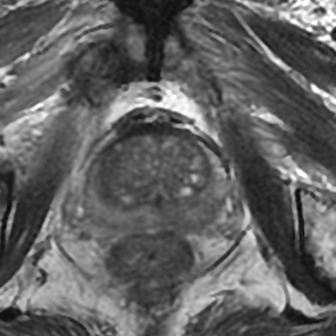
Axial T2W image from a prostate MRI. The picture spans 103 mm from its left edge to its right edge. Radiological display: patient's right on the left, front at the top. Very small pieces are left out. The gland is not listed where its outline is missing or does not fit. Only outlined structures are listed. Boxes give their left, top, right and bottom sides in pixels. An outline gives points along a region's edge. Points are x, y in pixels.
Findings: Level: mid-gland. Position of the prostate gland: box left=68, top=105, right=243, bottom=244. Position of the central gland: box left=95, top=122, right=210, bottom=214. Position of the periprostatic adipose tissue: outline (141, 75) (153, 79) (176, 79) (187, 85) (222, 133) (223, 148) (211, 142) (192, 119) (165, 105) (140, 108) (93, 130) (97, 110) (104, 98) (120, 84) (140, 78). It is outlined anterior to the prostate. Fat-to-gland area ratio on this slice: about 0.2. The lesion lies in the left posterior peripheral zone: box left=161, top=192, right=220, bottom=232. It measures 18 x 12 mm. The gland measures 54 mm transverse by 43 mm anteroposterior on this slice.